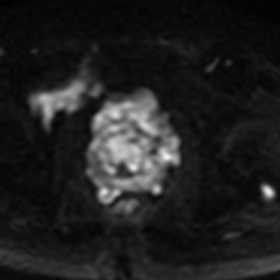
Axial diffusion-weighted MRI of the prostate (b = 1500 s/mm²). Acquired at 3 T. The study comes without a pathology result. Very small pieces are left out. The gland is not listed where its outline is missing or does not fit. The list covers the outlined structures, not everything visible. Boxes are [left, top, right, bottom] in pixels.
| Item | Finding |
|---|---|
| Prostate gland | box [82, 82, 186, 210] |
| Lesion | gland on both sides of the midline; box [89, 89, 182, 177]; about 55% of the gland's cross-section; hyperintense to the adjacent tissue |